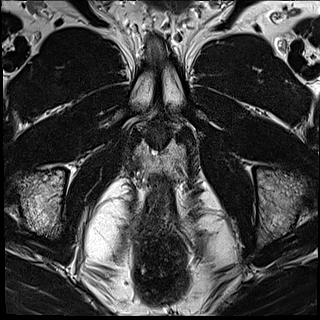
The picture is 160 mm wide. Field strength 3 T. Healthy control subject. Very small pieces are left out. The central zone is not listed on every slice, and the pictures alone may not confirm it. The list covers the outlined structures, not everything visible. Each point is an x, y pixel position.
- T2-weighted prostate MRI, transverse slice.
- Peripheral zone (PZ): (171, 161).